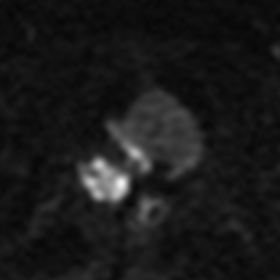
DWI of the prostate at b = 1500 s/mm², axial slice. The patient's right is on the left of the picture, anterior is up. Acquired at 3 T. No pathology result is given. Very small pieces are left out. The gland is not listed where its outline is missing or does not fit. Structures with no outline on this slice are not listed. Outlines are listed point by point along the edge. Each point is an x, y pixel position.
Position of the prostate: outline 144,88 169,88 203,125 203,158 185,177 140,182 135,194 115,210 97,206 78,184 74,161 86,149 106,146 103,121. The lesion lies in the right side of the gland: outline 119,120 126,120 135,129 146,148 149,166 128,187 123,196 119,199 108,199 92,191 82,177 81,166 86,160 115,163 124,154 114,129. It occupies about 30% of the gland on this slice. Relative to the tissue around it, it is markedly hyperintense.